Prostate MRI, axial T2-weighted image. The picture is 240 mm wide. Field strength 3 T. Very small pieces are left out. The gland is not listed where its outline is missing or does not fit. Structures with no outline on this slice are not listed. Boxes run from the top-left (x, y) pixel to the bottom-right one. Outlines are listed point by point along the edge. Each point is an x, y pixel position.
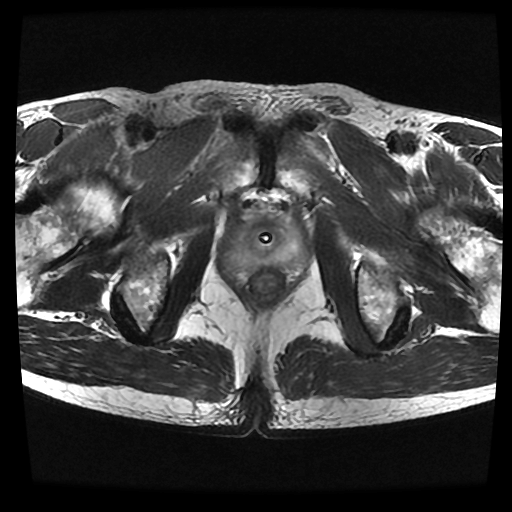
{"level": "apex", "prostate gland": "box (219, 207) to (315, 285)", "periprostatic fat": "outline 249,185 258,185 267,189 274,185 283,186 296,195 297,204 295,206 282,204 281,209 276,210 268,209 257,202 236,204 235,198; anterior to the gland; 9 mm thick in the anterior midline; 0.2 times the gland's area", "lesion": "none outlined"}